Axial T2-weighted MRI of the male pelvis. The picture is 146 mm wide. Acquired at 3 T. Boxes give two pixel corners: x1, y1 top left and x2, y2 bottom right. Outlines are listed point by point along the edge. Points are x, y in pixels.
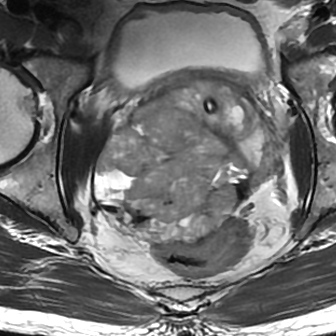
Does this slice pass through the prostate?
Yes.
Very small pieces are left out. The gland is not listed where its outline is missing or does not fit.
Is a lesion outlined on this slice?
Yes, one.
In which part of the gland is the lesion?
In the gland on both sides of the midline.
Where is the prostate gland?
Outline 166,74 199,74 231,84 271,123 278,144 279,170 270,188 229,228 204,244 154,247 133,239 103,210 89,179 93,151 111,117.
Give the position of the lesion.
Outline 196,85 227,85 248,111 247,132 235,139 253,183 238,190 237,211 215,234 165,242 123,214 122,199 131,180 102,174 98,155 111,126 132,105.